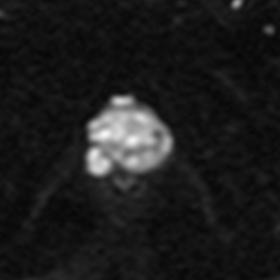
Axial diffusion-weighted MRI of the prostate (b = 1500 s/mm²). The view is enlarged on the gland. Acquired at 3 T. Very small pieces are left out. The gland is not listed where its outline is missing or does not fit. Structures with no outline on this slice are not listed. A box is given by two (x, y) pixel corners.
Findings: The prostate is at box (71, 77)-(183, 192). The lesion lies in the right side of the gland: box (77, 84)-(138, 183). It takes up about 35% of the gland's cross-section. It is hyperintense to the adjacent prostate tissue.